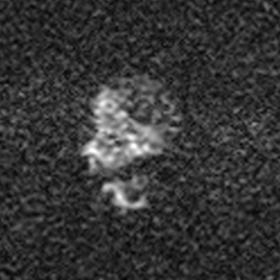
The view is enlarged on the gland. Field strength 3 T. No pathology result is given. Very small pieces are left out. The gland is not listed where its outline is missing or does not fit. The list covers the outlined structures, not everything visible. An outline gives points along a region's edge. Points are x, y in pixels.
{"study": "Axial diffusion-weighted MRI of the prostate (b = 1500 s/mm²)", "prostate": "outline (130, 73) (154, 73) (179, 96) (184, 104) (184, 130) (175, 146) (157, 159) (145, 161) (129, 172) (86, 177) (75, 166) (75, 150) (80, 132) (87, 124) (89, 96) (101, 84)", "lesion": "right side of the gland, crossing the midline; outline (107, 87) (116, 89) (132, 103) (132, 112) (143, 125) (165, 123) (174, 127) (177, 135) (158, 154) (107, 172) (89, 172) (82, 151) (91, 135) (96, 96); about 55% of the gland's cross-section; markedly hyperintense to the adjacent tissue"}